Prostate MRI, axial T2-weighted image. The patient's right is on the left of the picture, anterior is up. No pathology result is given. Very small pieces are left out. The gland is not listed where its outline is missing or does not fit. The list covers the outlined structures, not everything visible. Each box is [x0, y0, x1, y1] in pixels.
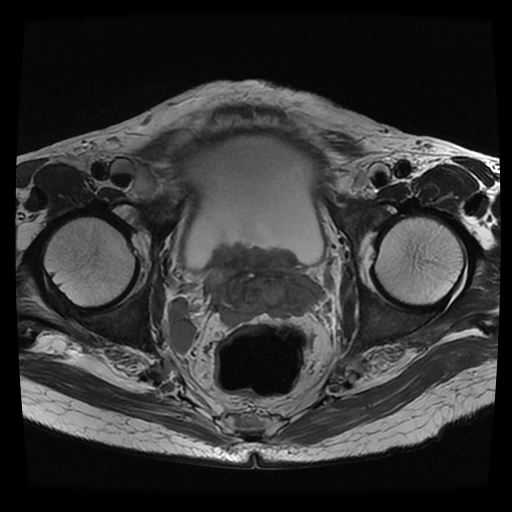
The lesion is in the prostate region, across the midline, at box [199, 246, 327, 321].